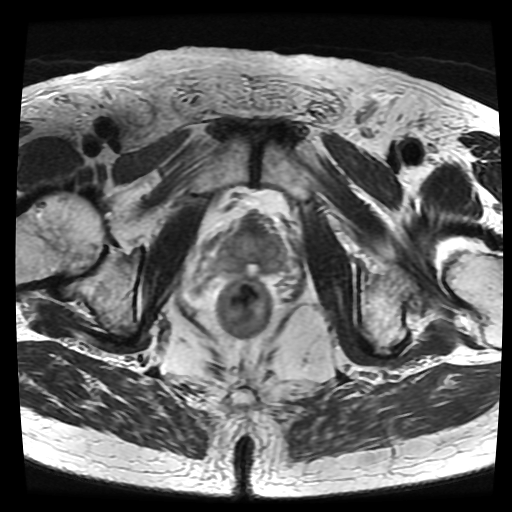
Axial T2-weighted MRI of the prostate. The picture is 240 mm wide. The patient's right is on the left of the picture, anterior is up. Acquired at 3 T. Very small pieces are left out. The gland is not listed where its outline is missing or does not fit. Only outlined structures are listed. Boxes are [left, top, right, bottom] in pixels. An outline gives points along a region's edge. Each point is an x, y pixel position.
- This slice is at the mid-gland.
- The prostate is at box [218, 213, 289, 276].
- Position of the periprostatic adipose tissue: outline 229,185 246,185 258,190 272,187 290,194 301,213 305,256 293,256 273,221 261,213 249,214 235,232 193,250 205,204. It lies anterior to and on both sides of the gland. Fat-to-gland area ratio on this slice: about 1.4.
- The lesion (left posterior gland): box [265, 242, 281, 272]. Size on this slice: 14 x 7 mm.
- On this slice the prostate is 33 mm wide and 30 mm front to back.